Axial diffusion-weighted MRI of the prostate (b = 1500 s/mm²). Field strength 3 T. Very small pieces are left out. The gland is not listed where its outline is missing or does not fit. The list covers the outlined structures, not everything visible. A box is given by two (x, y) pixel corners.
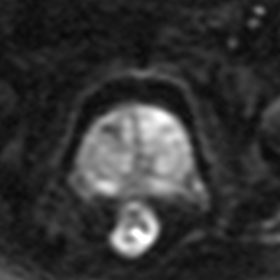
{"prostate gland": "box (69, 98)-(205, 203)", "lesion": "none outlined"}